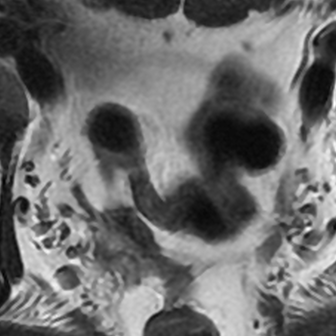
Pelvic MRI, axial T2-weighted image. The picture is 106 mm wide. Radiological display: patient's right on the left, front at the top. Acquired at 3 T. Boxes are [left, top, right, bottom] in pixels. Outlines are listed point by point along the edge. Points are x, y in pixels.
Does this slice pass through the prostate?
No. The slice lies above the base of the gland.